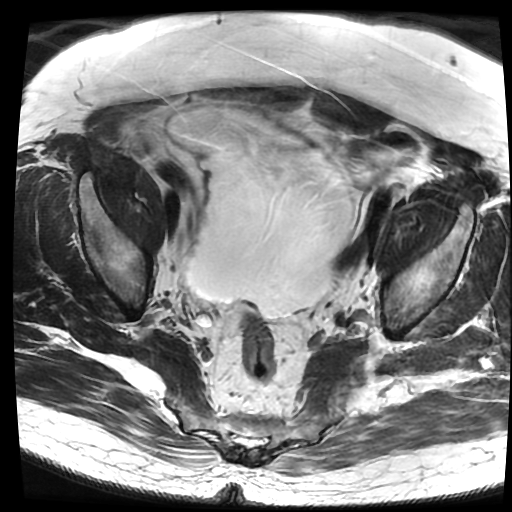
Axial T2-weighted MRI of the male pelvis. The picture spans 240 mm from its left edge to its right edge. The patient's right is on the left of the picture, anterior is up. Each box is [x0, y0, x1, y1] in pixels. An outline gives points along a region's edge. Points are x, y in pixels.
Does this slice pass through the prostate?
The prostate is not on this slice. The slice lies above the base of the gland.